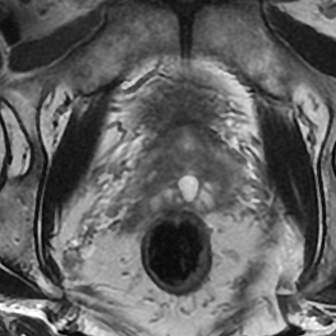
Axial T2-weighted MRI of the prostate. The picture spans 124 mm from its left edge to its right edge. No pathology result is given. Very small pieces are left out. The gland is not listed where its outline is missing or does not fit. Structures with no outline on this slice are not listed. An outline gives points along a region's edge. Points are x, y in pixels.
Prostate: outline 184,121 205,121 249,163 249,205 237,216 171,212 140,229 125,226 123,192 136,161 161,132. The periprostatic fat appears in 2 pieces: outline 114,103 136,106 151,127 150,136 131,165 116,204 121,220 98,235 60,273 53,255 56,223 96,150; outline 245,93 251,93 256,103 278,190 271,221 261,221 253,212 253,165 247,153 220,127 224,108. It lies on both sides of the gland. No lesion is outlined on this slice. The gland measures 48 mm transverse by 39 mm anteroposterior on this slice.